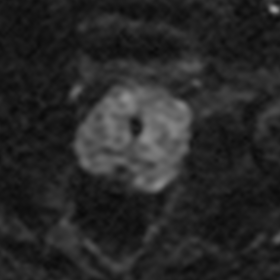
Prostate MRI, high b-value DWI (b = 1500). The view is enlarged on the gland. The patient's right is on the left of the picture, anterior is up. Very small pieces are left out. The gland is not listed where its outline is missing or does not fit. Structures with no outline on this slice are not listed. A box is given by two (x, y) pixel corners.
The prostate gland is at box (63, 73)-(203, 200). This slice has no outlined lesion.